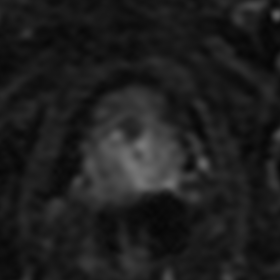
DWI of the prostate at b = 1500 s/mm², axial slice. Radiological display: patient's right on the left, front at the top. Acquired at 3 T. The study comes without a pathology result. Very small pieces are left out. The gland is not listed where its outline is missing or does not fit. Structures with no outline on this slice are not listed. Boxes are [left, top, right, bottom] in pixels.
The prostate is at box [72, 78, 198, 218]. This slice has no outlined lesion.